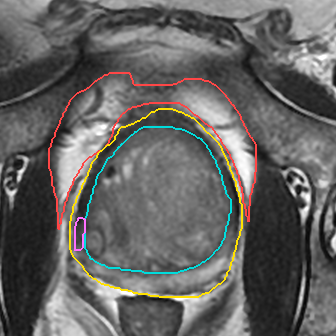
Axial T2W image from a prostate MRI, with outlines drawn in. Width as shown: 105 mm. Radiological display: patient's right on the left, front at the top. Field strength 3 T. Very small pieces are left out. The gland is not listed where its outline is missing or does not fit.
- Cyan: the central gland.
- Red: the periprostatic adipose tissue.
- Yellow: the prostate.
- Outlined in magenta: a lesion in the right posterior peripheral zone.
This slice is at the mid-gland. Relative to the tissue around it, the lesion is hypointense.